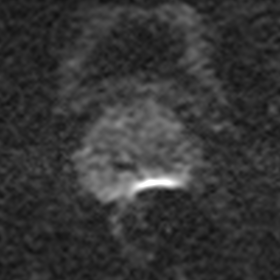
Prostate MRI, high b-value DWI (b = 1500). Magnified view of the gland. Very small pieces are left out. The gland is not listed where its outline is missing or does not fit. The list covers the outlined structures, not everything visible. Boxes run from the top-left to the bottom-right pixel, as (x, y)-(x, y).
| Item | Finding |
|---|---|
| Prostate gland | box (71, 98)-(203, 204) |
| Lesion | none outlined |